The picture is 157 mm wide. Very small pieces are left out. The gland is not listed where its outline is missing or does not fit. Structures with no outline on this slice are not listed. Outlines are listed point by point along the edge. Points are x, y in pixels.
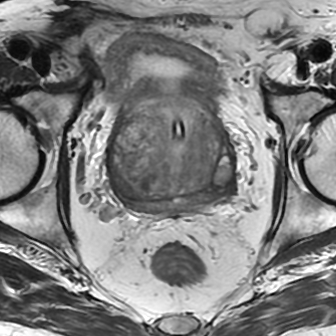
Axial T2W image from a prostate MRI. The prostate gland is at outline 155,91 197,96 221,113 242,157 232,204 206,214 153,220 113,203 101,169 108,127 123,105. Central gland: outline 148,103 189,105 219,128 225,138 220,164 202,191 156,203 130,202 120,192 111,169 111,142 122,124. The periprostatic adipose tissue appears in 2 pieces: outline 98,90 107,103 116,103 98,159 99,175 126,224 116,248 89,274 74,231 69,157 78,110; outline 234,86 262,93 274,132 275,196 268,226 256,246 227,210 242,193 247,176 244,156 219,108 220,98. It lies on both sides of the gland. Its area is about 0.8 times that of the gland on this slice. No lesion is outlined on this slice. On this slice the prostate is 65 mm wide and 59 mm front to back.